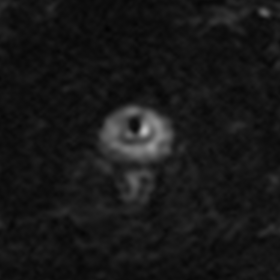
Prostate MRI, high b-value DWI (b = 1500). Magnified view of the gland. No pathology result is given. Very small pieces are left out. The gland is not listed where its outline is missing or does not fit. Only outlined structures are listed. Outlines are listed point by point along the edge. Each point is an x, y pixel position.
- Prostate gland: outline 136,92 155,95 185,113 188,151 176,166 167,169 109,172 88,157 85,128 97,107 118,95.
- The lesion (left side of the gland, crossing the midline): outline 139,113 155,113 159,120 159,132 152,142 132,141 132,117. Relative to the tissue around it, it is markedly hyperintense.